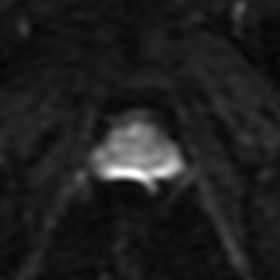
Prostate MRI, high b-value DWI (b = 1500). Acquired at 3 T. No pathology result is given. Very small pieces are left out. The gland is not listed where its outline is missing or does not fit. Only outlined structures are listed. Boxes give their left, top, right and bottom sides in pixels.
- Position of the prostate gland: box left=83, top=103, right=198, bottom=199.
- The lesion (left posterior gland): box left=146, top=151, right=186, bottom=184. Relative to the tissue around it, it is hyperintense.